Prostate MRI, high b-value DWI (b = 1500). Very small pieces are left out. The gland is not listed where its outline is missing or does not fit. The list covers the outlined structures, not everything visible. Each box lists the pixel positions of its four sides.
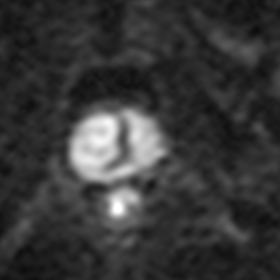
Position of the prostate gland: box left=59, top=97, right=171, bottom=193. The lesion (right side of the gland, crossing the midline): box left=83, top=109, right=123, bottom=165. Relative to the tissue around it, it is hyperintense.